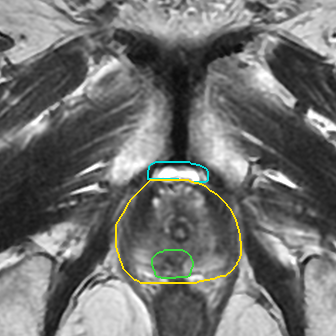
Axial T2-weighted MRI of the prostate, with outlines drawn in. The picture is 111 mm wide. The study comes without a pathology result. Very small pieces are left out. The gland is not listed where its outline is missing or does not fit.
Outlined in cyan: the periprostatic adipose tissue. Yellow: the prostate gland. The green line outlines a lesion in the right posterior gland, crossing the midline.
The lesion is mildly hypointense to the adjacent prostate tissue. The gland measures 41 mm transverse by 33 mm anteroposterior on this slice.